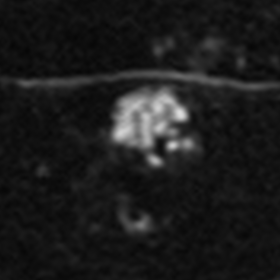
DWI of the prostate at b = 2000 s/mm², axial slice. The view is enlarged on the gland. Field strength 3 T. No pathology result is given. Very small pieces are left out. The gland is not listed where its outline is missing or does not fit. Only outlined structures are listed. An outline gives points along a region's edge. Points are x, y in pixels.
Findings: The lesion is in the prostate region, across the midline, at outline (145, 91) (169, 91) (184, 97) (192, 106) (191, 125) (184, 132) (161, 138) (154, 134) (153, 121) (145, 113) (135, 118) (131, 137) (127, 141) (107, 141) (106, 120) (113, 110) (126, 97).